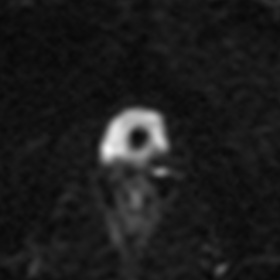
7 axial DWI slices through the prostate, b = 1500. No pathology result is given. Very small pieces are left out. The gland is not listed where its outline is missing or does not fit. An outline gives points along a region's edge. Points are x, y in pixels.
Picture 1. Prostate gland: outline (121, 95) (146, 95) (177, 116) (192, 144) (186, 163) (150, 177) (134, 177) (89, 162) (89, 130) (96, 116). The lesion (gland on both sides of the midline, in 2 parts on this slice): outline (115, 115) (128, 115) (137, 123) (137, 139) (126, 159) (104, 163) (96, 155) (96, 133); outline (145, 112) (159, 112) (167, 120) (171, 128) (171, 147) (167, 152) (151, 149) (140, 135) (140, 120).
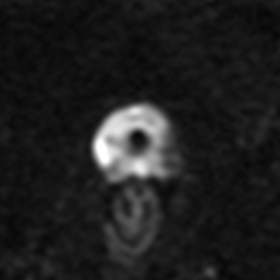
Picture 2. The prostate gland is at outline (121, 95) (152, 98) (167, 109) (184, 150) (184, 166) (176, 180) (110, 183) (89, 165) (89, 127) (96, 113). The lesion lies in the right side of the gland, crossing the midline: outline (107, 119) (129, 122) (133, 127) (131, 151) (163, 153) (167, 157) (167, 169) (153, 177) (131, 177) (118, 173) (114, 164) (102, 165) (96, 152) (96, 137) (99, 127).
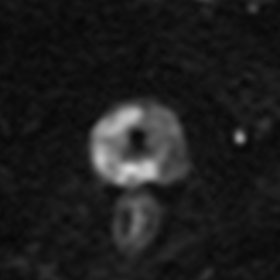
Picture 3. Prostate gland: outline (131, 94) (164, 98) (192, 137) (189, 175) (176, 188) (107, 191) (81, 161) (82, 122) (103, 101). The lesion (right side of the gland, crossing the midline): outline (127, 102) (143, 106) (143, 121) (115, 142) (110, 151) (121, 159) (128, 156) (157, 157) (161, 164) (159, 180) (149, 183) (114, 183) (100, 176) (96, 169) (92, 153) (92, 125) (101, 115).
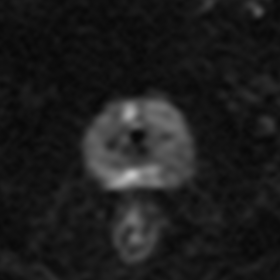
Picture 4. Position of the prostate gland: outline (123, 91) (171, 91) (194, 112) (205, 160) (201, 179) (187, 193) (169, 201) (121, 201) (86, 183) (79, 159) (82, 130) (100, 102). The lesion lies in the right side of the gland, crossing the midline, in 2 parts on this slice: outline (137, 161) (164, 164) (167, 179) (149, 190) (110, 190) (107, 187) (103, 179) (107, 170); outline (125, 98) (141, 98) (147, 107) (147, 124) (129, 136) (113, 128) (113, 106).
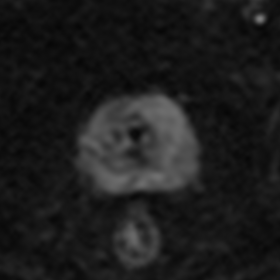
Picture 5. Prostate gland: outline (141, 88) (166, 88) (187, 112) (202, 147) (198, 175) (189, 187) (171, 194) (96, 200) (86, 193) (75, 171) (79, 123) (97, 98).
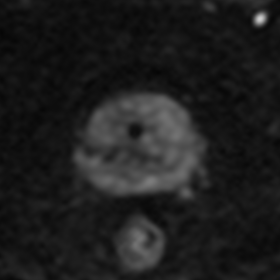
Picture 6. The prostate gland is at outline (121, 84) (170, 88) (205, 127) (208, 165) (193, 187) (166, 197) (97, 197) (76, 183) (68, 159) (72, 130) (96, 95).
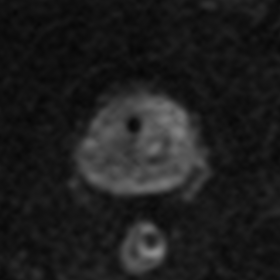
Picture 7. Position of the prostate gland: outline (139, 77) (188, 106) (206, 130) (209, 165) (191, 193) (156, 202) (118, 202) (89, 193) (74, 174) (75, 119) (106, 92).
The lesion: right side of the gland, crossing the midline, outlined on pictures 1 to 4, largest on picture 3; markedly hyperintense to the adjacent tissue on picture 3.